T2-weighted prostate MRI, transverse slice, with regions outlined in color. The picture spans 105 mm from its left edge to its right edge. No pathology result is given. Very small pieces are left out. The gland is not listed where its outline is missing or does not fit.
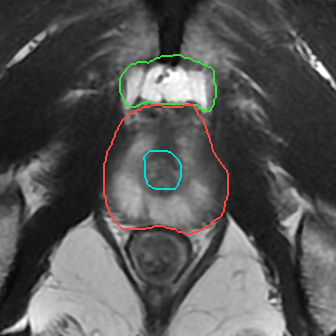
Cyan: the central gland. Outlined in green: the periprostatic fat. Outlined in red: the prostate gland.
The gland measures 38 mm transverse by 39 mm anteroposterior on this slice. About 10% of the gland's area here is central gland.